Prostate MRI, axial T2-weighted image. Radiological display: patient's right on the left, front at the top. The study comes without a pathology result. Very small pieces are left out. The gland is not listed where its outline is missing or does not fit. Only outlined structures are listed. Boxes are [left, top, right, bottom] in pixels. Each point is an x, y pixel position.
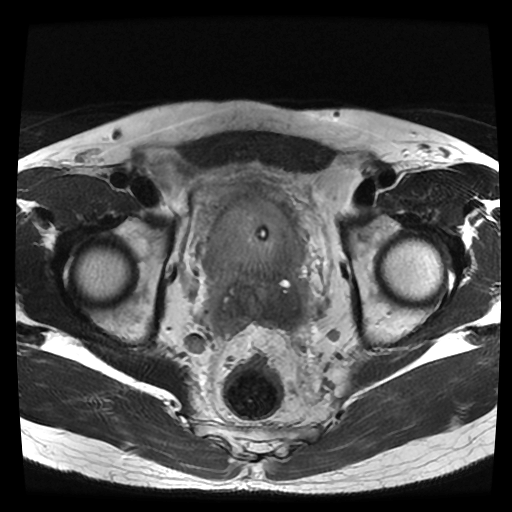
Findings: The prostate is at box [201, 191, 308, 336]. The periprostatic fat appears in 2 pieces: (182, 325); (330, 318). It is outlined posterior to and on both sides of the prostate. The lesion (prostate region, across the midline): box [215, 279, 301, 336]. It takes up about 30% of the gland's cross-section. It is mildly hypointense to the adjacent prostate tissue.